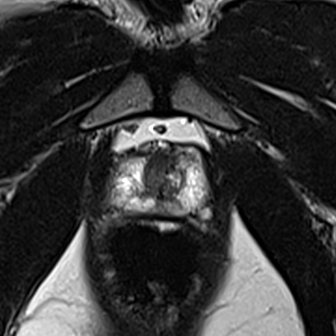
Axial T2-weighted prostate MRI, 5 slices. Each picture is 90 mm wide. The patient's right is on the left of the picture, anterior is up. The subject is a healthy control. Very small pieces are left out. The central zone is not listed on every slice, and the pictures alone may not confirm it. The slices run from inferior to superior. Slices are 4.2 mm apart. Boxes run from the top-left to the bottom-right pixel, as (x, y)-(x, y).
Picture 1. Position of the anterior fibromuscular stroma (AFMS): box (150, 152)-(176, 160).
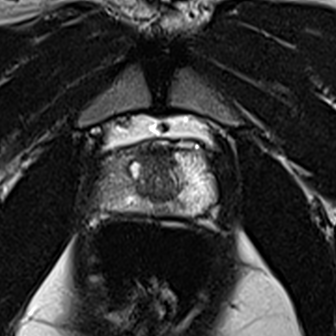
Picture 2. Anterior fibromuscular stroma (AFMS): box (133, 146)-(172, 152).
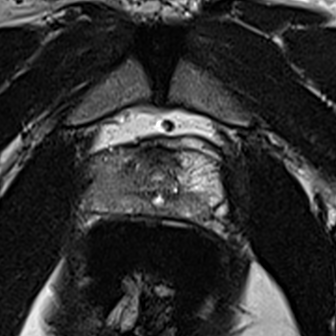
Picture 3. Position of the anterior fibromuscular stroma (AFMS): box (132, 145)-(173, 156).
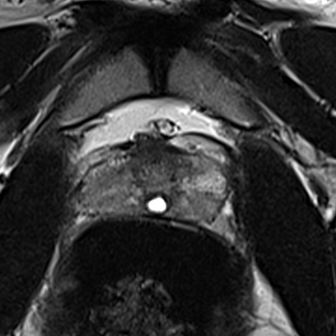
Picture 4. The anterior fibromuscular stroma (AFMS) is at box (133, 148)-(185, 158).
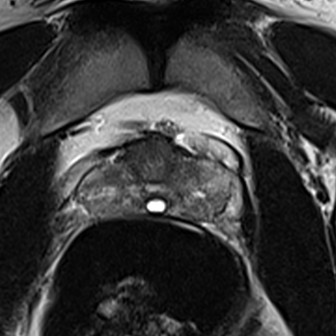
Picture 5. Peripheral zone: right part box (78, 161)-(140, 214); left part box (173, 158)-(231, 221).
Summary: Largest cross-section: about 41 x 21 mm (transverse x anteroposterior). About 25% of the outlined gland is transition zone.